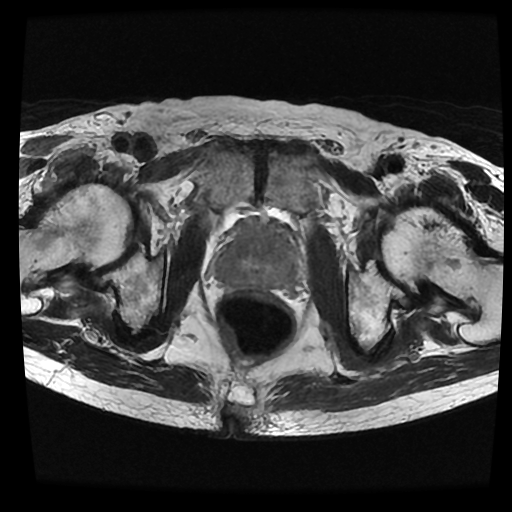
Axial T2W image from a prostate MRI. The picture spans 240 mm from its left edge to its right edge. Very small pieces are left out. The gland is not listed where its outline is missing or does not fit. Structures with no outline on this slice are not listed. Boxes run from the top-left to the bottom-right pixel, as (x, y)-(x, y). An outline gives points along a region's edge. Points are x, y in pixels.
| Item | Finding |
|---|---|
| Prostate | box (208, 215)-(305, 292) |
| Periprostatic fat | outline (243, 198) (248, 198) (256, 205) (270, 204) (302, 216) (309, 226) (307, 256) (303, 255) (295, 228) (289, 223) (273, 216) (251, 215) (241, 219) (219, 241) (208, 264) (207, 280) (203, 280) (200, 275) (201, 258) (215, 218) (224, 207); anterior to and on both sides of the gland; 5 mm thick in the anterior midline |
| Lesion | right side of the gland, crossing the midline; outline (251, 227) (282, 234) (287, 238) (285, 248) (266, 259) (254, 257) (242, 260) (238, 277) (232, 282) (220, 281) (212, 269) (215, 256) (223, 248) (232, 248) (237, 254) (234, 238); 37 x 18 mm; about 35% of the gland's cross-section; mildly hypointense to the adjacent tissue |
| Gland size | 45 x 36 mm (transverse x anteroposterior) |